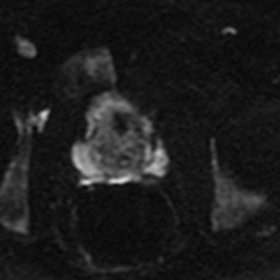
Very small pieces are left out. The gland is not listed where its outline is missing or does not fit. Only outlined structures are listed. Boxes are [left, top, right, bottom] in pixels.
DWI of the prostate at b = 1500 s/mm², axial slice. Position of the prostate: box [60, 83, 182, 195]. The lesion (posterior gland on both sides of the midline): box [66, 133, 174, 187]. It takes up about 35% of the gland's cross-section. It is markedly hyperintense to the adjacent prostate tissue.